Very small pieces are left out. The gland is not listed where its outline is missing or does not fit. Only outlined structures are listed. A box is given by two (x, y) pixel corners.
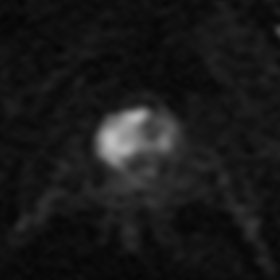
{"study": "DWI of the prostate at b = 1500 s/mm², axial slice", "prostate gland": "box (85, 91)-(182, 184)", "lesion": "gland on both sides of the midline; box (97, 106)-(174, 172); about 50% of the gland's cross-section"}